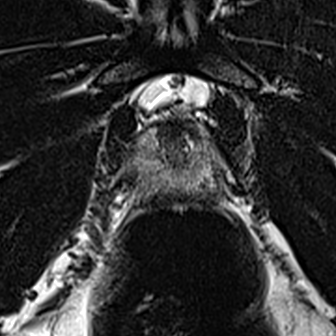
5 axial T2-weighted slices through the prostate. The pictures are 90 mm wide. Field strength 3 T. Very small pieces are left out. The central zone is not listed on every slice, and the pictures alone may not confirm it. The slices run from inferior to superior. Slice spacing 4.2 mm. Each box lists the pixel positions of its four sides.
Picture 1. The peripheral zone is at box left=136, top=126, right=218, bottom=195.
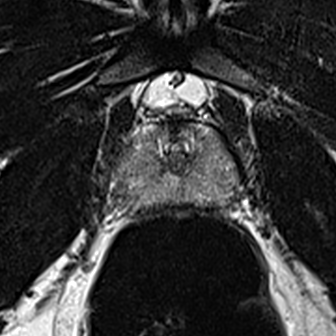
Picture 2. Transition zone: box left=157, top=129, right=198, bottom=176.
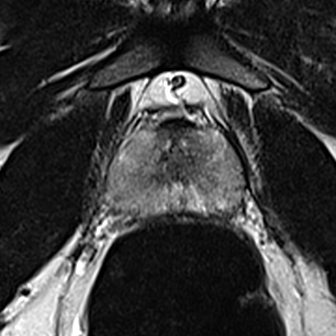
Picture 3. The transition zone is at box left=159, top=131, right=205, bottom=183.
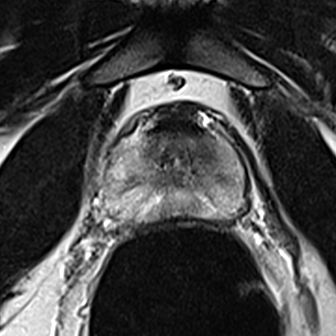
Picture 4. Transition zone: box left=146, top=135, right=217, bottom=185.
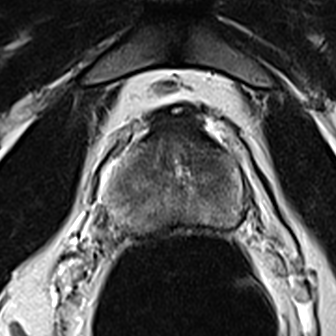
Picture 5. The transition zone is at box left=149, top=148, right=209, bottom=193.
{"gland": "36 x 27 mm (transverse x anteroposterior) at its widest", "transition zone": "about 20% of the outlined gland", "peripheral zone": "about 65% of the outlined gland"}